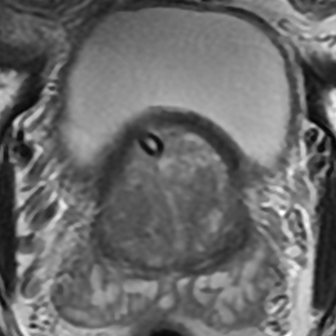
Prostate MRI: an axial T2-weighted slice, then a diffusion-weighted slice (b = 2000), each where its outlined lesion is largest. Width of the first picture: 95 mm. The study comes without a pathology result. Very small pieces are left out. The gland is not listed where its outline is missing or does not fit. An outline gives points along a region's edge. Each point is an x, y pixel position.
T2: lesion at outline 139,183 160,199 164,230 146,243 120,243 102,228 100,209 116,187.
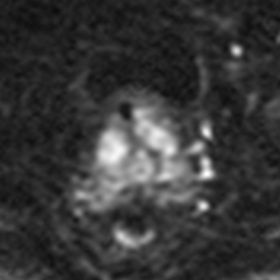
DWI: lesion at outline 108,117 129,121 136,134 136,160 118,174 96,174 91,167 91,140.
The lesion outlined on T2 is in the right posterior central gland and measures 18 x 16 mm. The lesion outlined on DWI is in the right side of the gland.